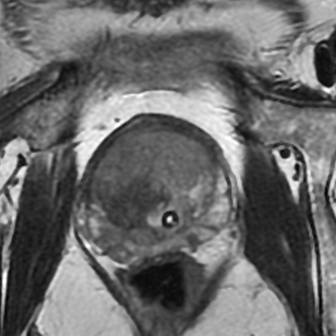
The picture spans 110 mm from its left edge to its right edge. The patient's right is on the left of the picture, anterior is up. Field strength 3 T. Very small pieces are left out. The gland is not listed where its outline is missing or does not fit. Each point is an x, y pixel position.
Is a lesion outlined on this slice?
Yes, two separate areas.
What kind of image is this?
Axial T2-weighted MRI of the prostate.
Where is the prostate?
(159, 186).
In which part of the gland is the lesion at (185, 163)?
In the left anterior gland.
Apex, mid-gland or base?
Mid-gland.
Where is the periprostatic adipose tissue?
(159, 97).
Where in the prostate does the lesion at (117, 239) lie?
In the right posterior gland.